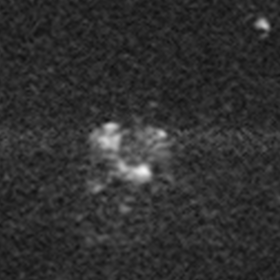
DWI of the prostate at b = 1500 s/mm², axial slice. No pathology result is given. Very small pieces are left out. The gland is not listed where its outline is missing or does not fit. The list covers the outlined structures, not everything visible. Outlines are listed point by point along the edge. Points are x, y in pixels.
- The prostate is at outline (104, 112) (126, 112) (169, 121) (173, 125) (176, 145) (167, 158) (167, 174) (159, 190) (127, 194) (89, 169) (83, 159) (83, 126) (88, 119).
- The lesion is in the right side of the gland, crossing the midline, at outline (103, 119) (120, 119) (131, 126) (132, 136) (125, 153) (133, 161) (153, 161) (158, 166) (158, 181) (154, 185) (135, 188) (114, 181) (105, 172) (92, 148) (92, 130). It occupies about 45% of the gland on this slice. Relative to the tissue around it, it is hyperintense.